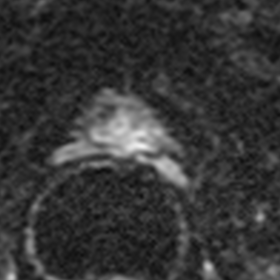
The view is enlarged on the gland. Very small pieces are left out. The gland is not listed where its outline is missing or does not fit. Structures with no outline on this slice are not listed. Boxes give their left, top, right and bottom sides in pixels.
Prostate MRI, high b-value DWI (b = 1500). Prostate gland: box left=83, top=97, right=183, bottom=177. The lesion lies in the left side of the gland, crossing the midline: box left=118, top=125, right=166, bottom=162. It occupies about 25% of the gland on this slice. It is hyperintense to the adjacent prostate tissue.